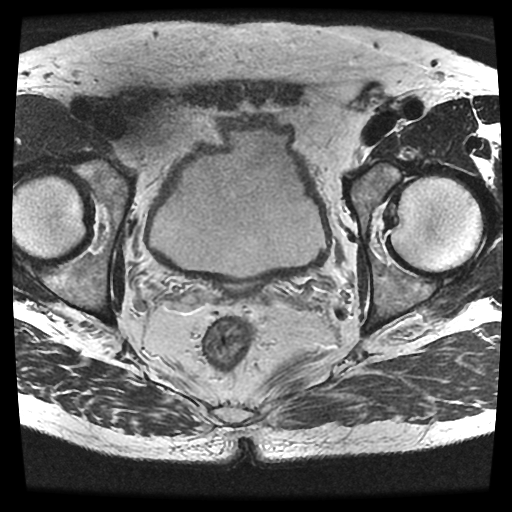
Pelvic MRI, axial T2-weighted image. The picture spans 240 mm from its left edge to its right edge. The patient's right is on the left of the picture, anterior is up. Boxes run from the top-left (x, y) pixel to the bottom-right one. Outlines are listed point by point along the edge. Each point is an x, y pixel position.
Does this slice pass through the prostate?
The prostate is not on this slice. The slice lies above the base of the gland.